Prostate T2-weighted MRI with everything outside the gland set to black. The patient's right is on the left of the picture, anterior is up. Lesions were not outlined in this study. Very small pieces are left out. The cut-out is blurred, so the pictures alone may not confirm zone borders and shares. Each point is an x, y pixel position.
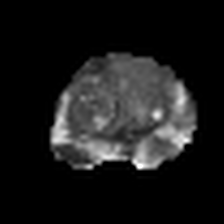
Picture 1. The peripheral zone is at (68, 144).
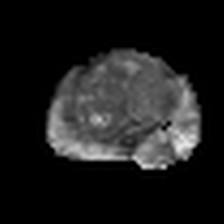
Picture 2. Position of the peripheral zone: (68, 138).
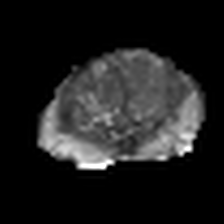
Picture 3. Position of the peripheral zone: (52, 135).
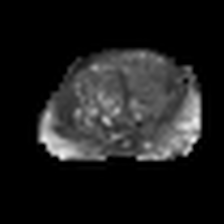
Picture 4. Peripheral zone: (179, 139).
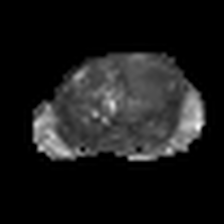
Picture 5. The peripheral zone lies on both sides: on the right at (46, 135); on the left at (188, 128).
Summary: About 65% of the outlined gland is central gland.